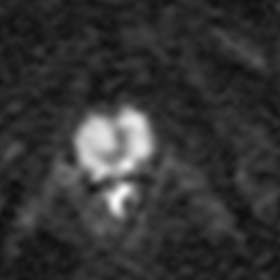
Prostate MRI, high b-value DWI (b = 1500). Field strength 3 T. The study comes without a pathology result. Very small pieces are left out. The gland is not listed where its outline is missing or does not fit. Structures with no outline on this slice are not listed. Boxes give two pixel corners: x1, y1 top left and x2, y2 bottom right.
{"prostate": "box x1=63 y1=101 x2=159 y2=185", "lesion": "gland on both sides of the midline; box x1=79 y1=113 x2=151 y2=165; about 45% of the gland's cross-section; markedly hyperintense to the adjacent tissue"}